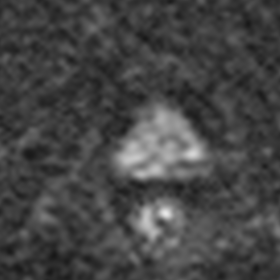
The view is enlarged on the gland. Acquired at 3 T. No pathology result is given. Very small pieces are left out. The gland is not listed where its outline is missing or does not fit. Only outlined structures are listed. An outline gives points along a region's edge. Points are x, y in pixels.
Findings: Axial diffusion-weighted MRI of the prostate (b = 2000 s/mm²). Prostate gland: outline (155, 81) (191, 94) (222, 133) (227, 172) (216, 189) (187, 198) (120, 198) (107, 188) (101, 134) (136, 91). No lesion is outlined on this slice.